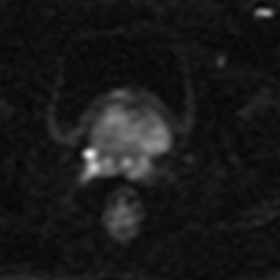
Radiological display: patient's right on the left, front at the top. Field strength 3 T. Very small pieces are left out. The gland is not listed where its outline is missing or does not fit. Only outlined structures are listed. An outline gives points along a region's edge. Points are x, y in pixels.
{"study": "DWI of the prostate at b = 1500 s/mm², axial slice", "prostate": "outline (111, 92) (140, 92) (161, 104) (174, 120) (177, 157) (168, 164) (168, 181) (161, 186) (122, 186) (97, 198) (75, 198) (64, 182) (65, 144) (88, 118) (95, 102)", "lesion": "right posterior gland; outline (86, 137) (104, 138) (112, 149) (119, 151) (122, 156) (122, 176) (118, 180) (94, 189) (81, 189) (74, 182) (77, 144)"}